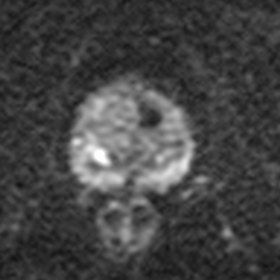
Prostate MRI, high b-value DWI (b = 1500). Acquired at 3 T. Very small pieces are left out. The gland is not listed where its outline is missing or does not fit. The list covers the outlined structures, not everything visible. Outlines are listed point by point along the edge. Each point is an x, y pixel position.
Position of the prostate: outline 121,75 145,78 189,116 196,137 196,189 189,200 97,201 73,185 61,153 62,128 85,93. The lesion (left posterior gland): outline 165,157 184,158 184,179 180,186 168,192 151,192 139,189 135,184 129,185 138,169. It is hyperintense to the adjacent prostate tissue.